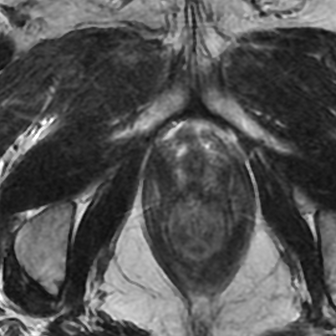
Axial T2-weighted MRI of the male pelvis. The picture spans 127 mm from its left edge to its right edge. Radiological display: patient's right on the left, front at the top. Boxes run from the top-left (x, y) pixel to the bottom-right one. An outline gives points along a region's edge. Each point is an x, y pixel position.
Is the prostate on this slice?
No. The slice is inferior to the prostate apex.